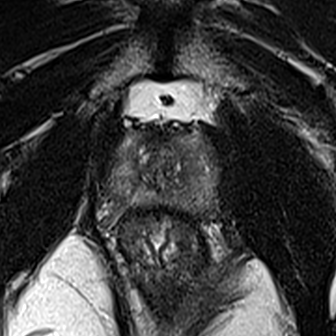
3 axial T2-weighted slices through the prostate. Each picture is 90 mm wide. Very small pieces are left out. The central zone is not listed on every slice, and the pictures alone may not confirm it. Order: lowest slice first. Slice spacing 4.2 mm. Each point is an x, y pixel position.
Picture 1. The peripheral zone (PZ) lies on both sides: on the right at (127, 186); on the left at (197, 189).
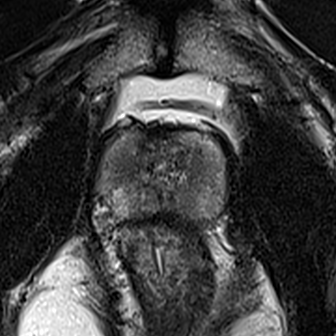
Picture 2. The peripheral zone (PZ) lies on both sides: on the right at (122, 189); on the left at (207, 191).
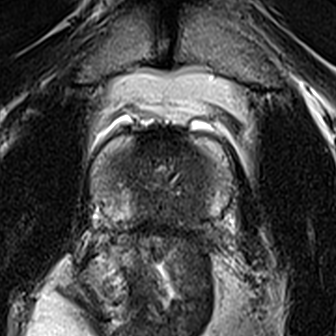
Picture 3. The peripheral zone (PZ) lies on both sides: on the right at (111, 196); on the left at (214, 154).
Largest cross-section on picture 3: 38 x 27 mm (transverse x anteroposterior). About 30% of the outlined gland is transition zone.